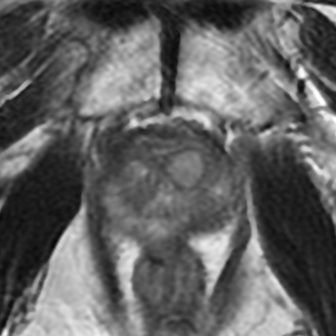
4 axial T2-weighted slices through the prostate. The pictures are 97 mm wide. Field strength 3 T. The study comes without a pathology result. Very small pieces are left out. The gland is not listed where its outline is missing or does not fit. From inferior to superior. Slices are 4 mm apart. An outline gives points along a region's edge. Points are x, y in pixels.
Picture 1, mid-gland. The periprostatic fat is at outline 147,98 156,98 162,106 181,98 198,98 218,112 223,131 215,132 190,119 176,118 151,119 130,127 116,127 117,113. Lesion 1 lies in the left anterior central gland: outline 176,148 194,148 205,157 205,179 192,190 171,186 157,173 159,159. Lesion 2 lies in the left posterior peripheral zone: outline 210,196 235,202 229,220 214,230 184,233 185,219.
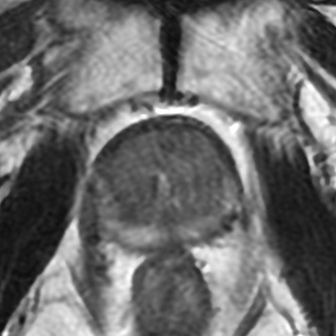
Picture 2, mid-gland. Periprostatic fat: outline 137,92 218,101 236,108 247,124 257,151 262,182 260,213 254,212 247,192 222,147 199,129 168,118 146,118 120,129 98,149 79,179 81,146 88,128 106,108 134,97.
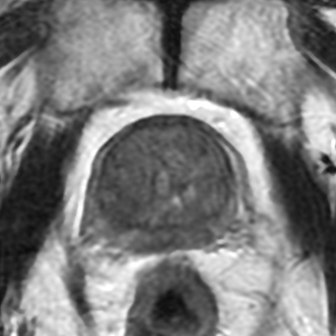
Picture 3, mid-gland. The periprostatic fat is at outline 140,87 199,88 252,121 265,146 281,215 275,247 260,247 252,239 249,188 239,161 212,131 179,119 130,124 111,138 86,199 83,236 67,239 59,205 73,141 101,100.
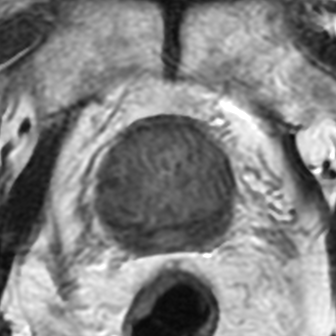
Picture 4. The periprostatic fat is at outline 125,74 158,75 218,90 250,116 267,147 273,181 270,213 251,238 234,239 229,231 234,182 218,135 168,109 118,129 90,162 88,189 94,212 119,261 77,262 69,256 57,213 65,131 80,103 104,82.
- Largest cross-section: about 45 x 40 mm (transverse x anteroposterior).
- Lesion 1 is in the left anterior central gland, mid-gland, on picture 1 (14 x 12 mm), about 0.5 mL.
- Lesion 2: left posterior peripheral zone, mid-gland, outlined on picture 1 (17 x 9 mm), about 0.4 mL; mildly hypointense to the adjacent tissue.